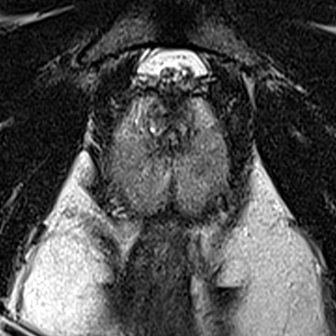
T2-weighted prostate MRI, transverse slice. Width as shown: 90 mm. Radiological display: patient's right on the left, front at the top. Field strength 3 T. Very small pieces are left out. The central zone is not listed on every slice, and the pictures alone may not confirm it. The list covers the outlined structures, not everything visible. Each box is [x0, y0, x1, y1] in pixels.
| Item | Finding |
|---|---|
| Peripheral zone (PZ) | right box [113, 97, 173, 216]; left box [177, 97, 227, 214] |
| Transition zone (TZ) | box [149, 104, 197, 164] |
| Anterior fibromuscular stroma | box [158, 87, 186, 100] |
| Gland size | 31 x 35 mm (transverse x anteroposterior) |
| Peripheral zone signal | hyperintense to the transition zone |